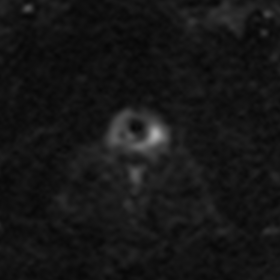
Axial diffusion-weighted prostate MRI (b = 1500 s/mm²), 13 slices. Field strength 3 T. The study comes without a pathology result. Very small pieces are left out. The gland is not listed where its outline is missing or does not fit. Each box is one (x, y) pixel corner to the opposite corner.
Picture 1. Position of the prostate gland: box (93, 95) to (183, 166). Lesion 1 lies in the left side of the gland: box (141, 119) to (168, 151).
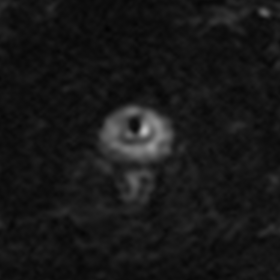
Picture 2. Position of the prostate gland: box (84, 92) to (189, 172). Lesion 1 is in the left side of the gland, crossing the midline, at box (132, 113) to (159, 142).
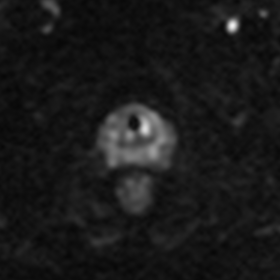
Picture 3. Prostate gland: box (84, 95) to (186, 175). Lesion 1 lies in the left side of the gland: box (132, 110) to (159, 145).
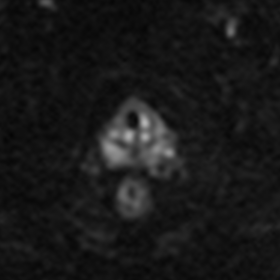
Picture 4. The prostate gland is at box (84, 89) to (186, 184).
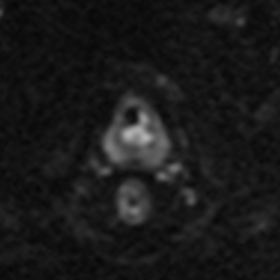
Picture 5. Position of the prostate gland: box (93, 83) to (174, 172). Lesion 2 lies in the gland on both sides of the midline: box (105, 107) to (165, 157).
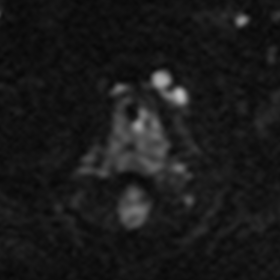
Picture 6. Position of the prostate gland: box (67, 62) to (195, 187). Lesion 3 lies in the left anterior gland: box (144, 62) to (195, 110).
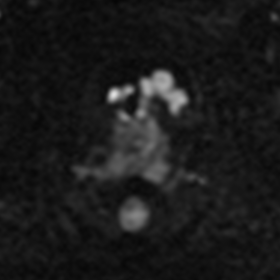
Picture 7. The prostate gland is at box (93, 62) to (189, 187). Lesion 3 lies in the left anterior gland, crossing the midline: box (105, 62) to (189, 118).
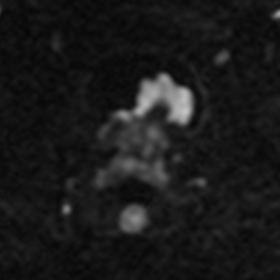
Picture 8. Prostate gland: box (93, 68) to (207, 196). Lesion 3 (left anterior gland, crossing the midline): box (117, 68) to (207, 130).
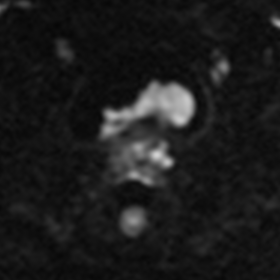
Picture 9. Position of the prostate gland: box (96, 77) to (204, 193). Lesion 3 lies in the anterior gland on both sides of the midline, in 2 parts on this slice: box (96, 77) to (204, 139); box (144, 145) to (180, 175).
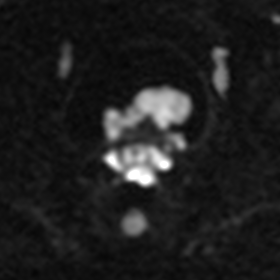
Picture 10. The prostate gland is at box (96, 80) to (198, 202). Lesion 3 is in the gland on both sides of the midline, in 2 parts on this slice, at box (96, 80) to (198, 139); box (120, 154) to (182, 196).
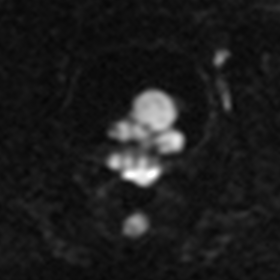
Picture 11. The prostate gland is at box (99, 83) to (192, 193). Lesion 3 (gland on both sides of the midline, in 2 parts on this slice): box (102, 83) to (192, 157); box (120, 163) to (168, 187).
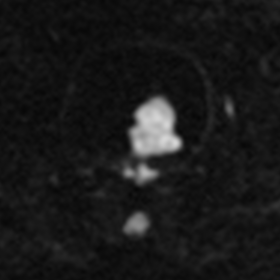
Picture 12. Lesion 3 lies in the prostate region, mostly left of the midline: box (126, 95) to (189, 163).
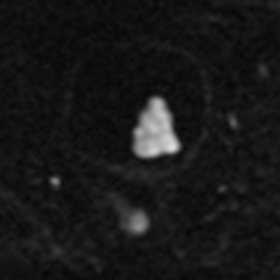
Picture 13. Lesion 3 lies in the prostate region, mostly left of the midline: box (126, 89) to (186, 166).
Summary: Lesion 1 is in the left side of the gland, on pictures 1 to 3; markedly hyperintense to the adjacent tissue on picture 1. Lesion 2: gland on both sides of the midline, outlined on picture 5; markedly hyperintense to the adjacent tissue. Lesion 3 is in the left anterior gland, crossing the midline, on pictures 6 to 13.